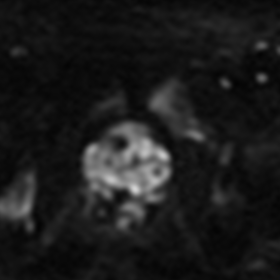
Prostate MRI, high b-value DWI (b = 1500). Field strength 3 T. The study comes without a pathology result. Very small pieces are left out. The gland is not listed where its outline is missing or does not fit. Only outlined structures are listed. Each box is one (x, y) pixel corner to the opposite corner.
Prostate gland: box (64, 110) to (192, 213). The lesion is in the gland on both sides of the midline, at box (76, 137) to (180, 204). It takes up about 55% of the gland's cross-section.